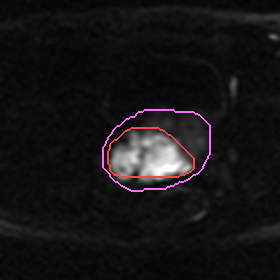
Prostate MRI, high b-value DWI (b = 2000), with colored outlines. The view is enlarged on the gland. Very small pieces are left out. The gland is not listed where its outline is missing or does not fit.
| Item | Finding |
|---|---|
| Magenta | prostate |
| Red | a lesion in the gland on both sides of the midline |